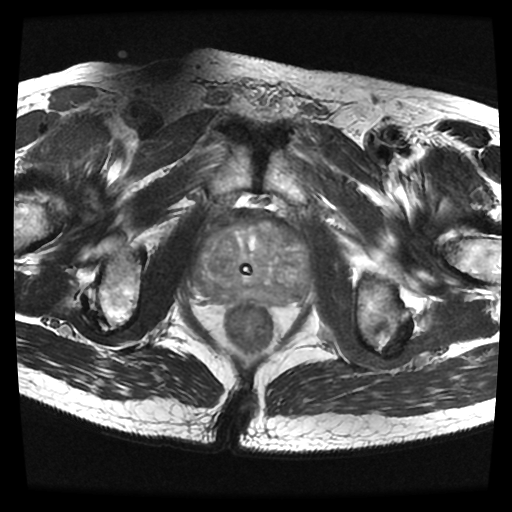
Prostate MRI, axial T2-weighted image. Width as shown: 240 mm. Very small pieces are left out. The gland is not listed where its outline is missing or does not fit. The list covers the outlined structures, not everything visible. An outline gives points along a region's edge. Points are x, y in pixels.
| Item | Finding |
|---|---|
| Prostate gland | outline 235,205 276,211 303,234 314,260 308,302 270,307 206,305 197,298 190,275 197,231 |
| Periprostatic fat | outline 245,190 263,190 269,194 277,195 287,201 288,212 271,211 265,206 256,203 243,204 236,202 239,194; anterior to the gland |
| Lesion | none outlined |